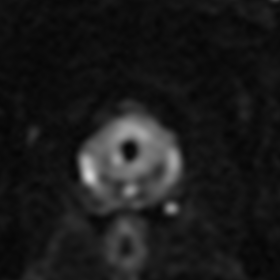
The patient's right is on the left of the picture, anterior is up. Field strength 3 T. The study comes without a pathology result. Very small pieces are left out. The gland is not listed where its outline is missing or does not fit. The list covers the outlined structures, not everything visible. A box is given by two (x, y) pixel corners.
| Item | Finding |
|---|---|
| Study | DWI of the prostate at b = 1500 s/mm², axial slice |
| Prostate gland | box (57, 91)-(189, 216) |
| Lesion | right side of the gland; box (68, 141)-(106, 194); hyperintense to the adjacent tissue |